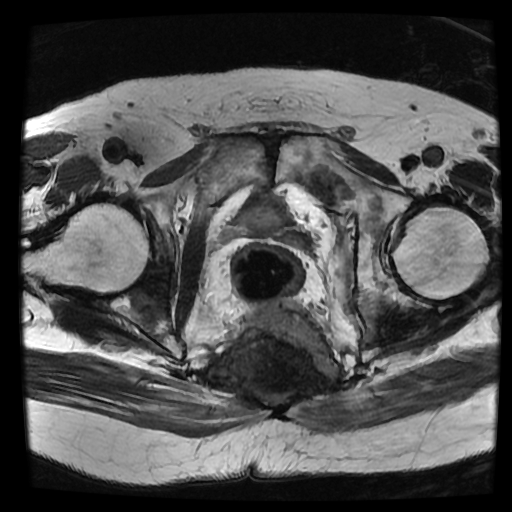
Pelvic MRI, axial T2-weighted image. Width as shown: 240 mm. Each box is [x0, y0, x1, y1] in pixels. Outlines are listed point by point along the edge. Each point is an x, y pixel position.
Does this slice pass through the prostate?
Yes.
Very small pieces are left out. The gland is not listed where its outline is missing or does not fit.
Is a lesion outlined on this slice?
Yes, one.
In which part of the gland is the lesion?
In the left posterior gland.
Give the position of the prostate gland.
(265, 215).
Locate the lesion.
(296, 239).
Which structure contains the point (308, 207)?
The periprostatic adipose tissue.